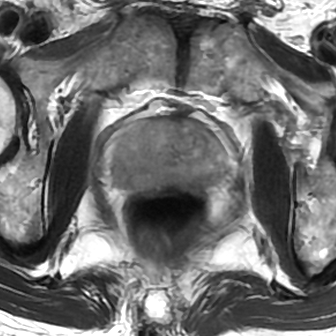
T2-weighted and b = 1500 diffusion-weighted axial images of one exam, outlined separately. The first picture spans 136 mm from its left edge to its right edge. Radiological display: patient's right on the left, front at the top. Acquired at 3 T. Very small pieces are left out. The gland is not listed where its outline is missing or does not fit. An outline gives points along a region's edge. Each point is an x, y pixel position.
T2: lesion at outline 122,136 136,143 146,157 169,153 190,162 206,153 217,154 227,159 227,174 209,189 120,194 112,189 109,171 112,147.
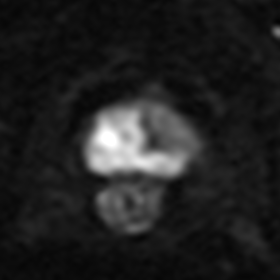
DWI: lesion at outline 121,106 134,107 142,114 150,145 174,146 186,155 186,167 181,172 153,176 99,173 89,167 85,155 89,131 101,115.
The lesion outlined on T2 is in the posterior gland on both sides of the midline and measures 49 x 24 mm. The lesion outlined on DWI is in the gland on both sides of the midline. It is mildly hypointense on T2 and markedly hyperintense on DWI.